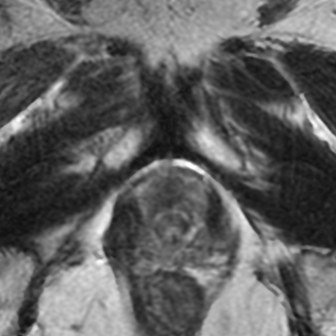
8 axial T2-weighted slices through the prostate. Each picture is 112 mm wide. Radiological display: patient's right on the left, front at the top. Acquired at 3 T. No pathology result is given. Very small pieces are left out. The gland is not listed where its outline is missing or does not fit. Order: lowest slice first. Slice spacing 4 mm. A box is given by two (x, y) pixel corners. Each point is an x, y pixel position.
Picture 1, apex. Prostate: box (121, 163)-(240, 277). Lesion 1 (left posterior gland): (200, 249).
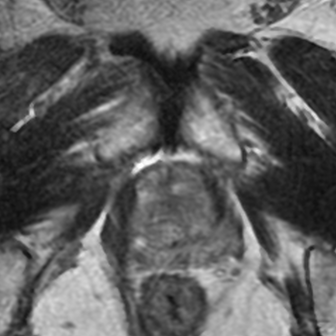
Picture 2, apex. The prostate is at box (111, 159)-(255, 277). Lesion 1 lies in the left posterior gland: box (182, 208)-(249, 270).
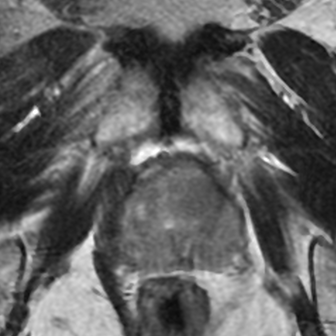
Picture 3, mid-gland. Prostate: box (103, 153)-(256, 280). Lesion 1 lies in the left posterior gland: box (170, 191)-(248, 272).
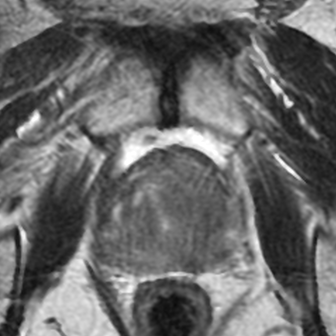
Picture 4, mid-gland. Position of the prostate: box (87, 144)-(255, 283). Lesion 1 lies in the left side of the gland: box (172, 190)-(235, 276).
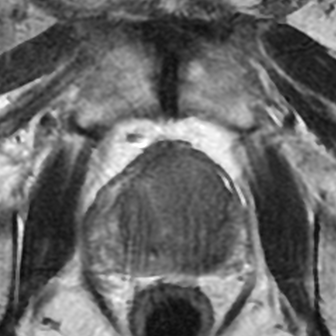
Picture 5, mid-gland. The prostate is at box (80, 139)-(258, 284). Lesion 1 (left side of the gland): box (168, 170)-(244, 277). Lesion 2 is in the right side of the gland, at (136, 227).
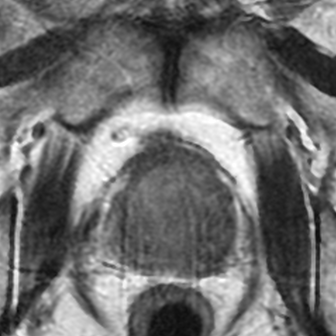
Picture 6, mid-gland. Prostate: box (92, 137)-(256, 287). Lesion 1 lies in the left side of the gland: box (186, 179)-(240, 280). Lesion 2 (right side of the gland): (141, 244).
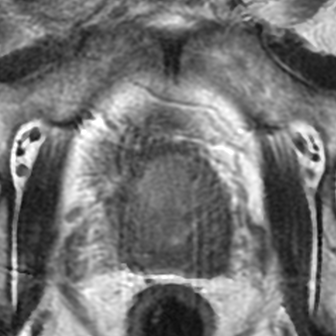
Picture 7, base. The prostate is at box (97, 138)-(249, 289). Lesion 1 lies in the left side of the gland: box (178, 172)-(240, 284). Lesion 2 lies in the right side of the gland: (142, 248).
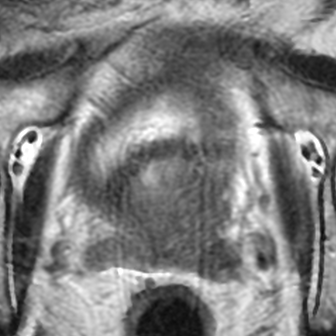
Picture 8. Lesion 1 lies in the prostate region, left of the midline: (218, 262).
- Prostate: 59 mm transverse, 48 mm anteroposterior, 32 mm craniocaudal; outlined volume about 52 mL.
- Lesion 1 is in the left side of the gland, on pictures 1 to 8, about 13 mL; mildly hypointense to the adjacent tissue on picture 5.
- Lesion 2: right side of the gland, mid-gland to base, outlined on pictures 5 to 7, about 3.7 mL; mildly hypointense to the adjacent tissue on picture 7.
- Outlined periprostatic fat: about 21 mL, or 0.4 times the gland's volume.